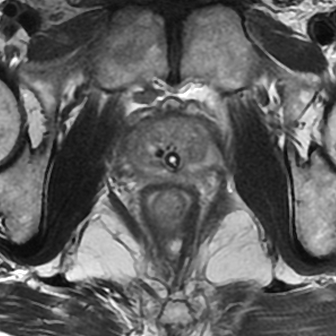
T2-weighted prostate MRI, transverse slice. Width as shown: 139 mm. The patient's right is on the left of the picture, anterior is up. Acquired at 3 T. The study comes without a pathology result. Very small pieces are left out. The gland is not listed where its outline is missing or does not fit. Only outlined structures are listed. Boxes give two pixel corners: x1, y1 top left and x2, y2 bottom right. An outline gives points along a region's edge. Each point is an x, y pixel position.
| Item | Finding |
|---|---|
| Level | mid-gland |
| Prostate gland | box x1=121 y1=113 x2=217 y2=180 |
| Central gland | box x1=131 y1=119 x2=212 y2=172 |
| Periprostatic fat | outline 144,76 162,77 168,85 194,80 217,89 226,101 228,131 219,133 197,111 190,108 186,101 176,96 146,109 135,118 120,116 120,100 126,88; anterior to and on both sides of the gland; 5 mm thick in the anterior midline |
| Lesion | left central gland; box x1=190 y1=136 x2=206 y2=159; 10 x 7 mm; mildly hypointense to the adjacent tissue |
| Central gland share | about 65% of the gland's area |